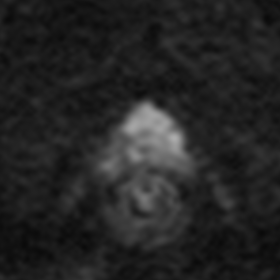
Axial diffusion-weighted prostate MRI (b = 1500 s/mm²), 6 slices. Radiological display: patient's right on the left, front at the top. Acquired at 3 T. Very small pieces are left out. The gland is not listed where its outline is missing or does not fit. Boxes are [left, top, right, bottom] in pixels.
Picture 1. The prostate is at box [75, 87, 207, 192]. The lesion is in the gland on both sides of the midline, at box [116, 98, 184, 155].
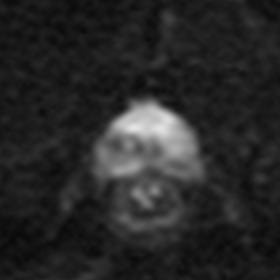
Picture 2. The prostate is at box [86, 94, 211, 196]. The lesion is in the anterior gland on both sides of the midline, at box [109, 98, 192, 158].
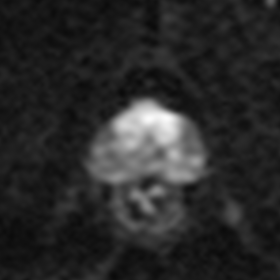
Picture 3. Position of the prostate: box [79, 79, 211, 192]. The lesion (gland on both sides of the midline): box [109, 90, 188, 158].
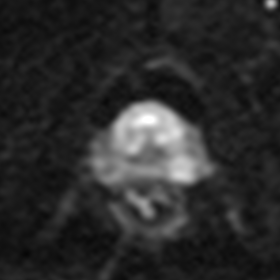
Picture 4. The prostate is at box [86, 94, 215, 189]. The lesion is in the right anterior gland, crossing the midline, at box [109, 105, 177, 151].
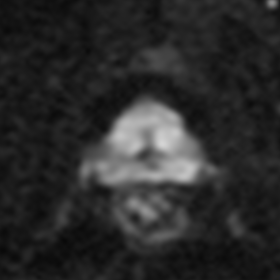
Picture 5. The prostate is at box [86, 90, 211, 189]. The lesion lies in the gland on both sides of the midline: box [105, 106, 192, 162].
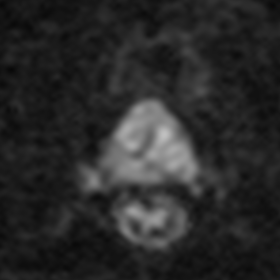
Picture 6. The prostate is at box [94, 98, 207, 189]. The lesion (gland on both sides of the midline): box [116, 109, 188, 177].
The lesion: gland on both sides of the midline, outlined on pictures 1 to 6, largest on picture 3; markedly hyperintense to the adjacent tissue on picture 3.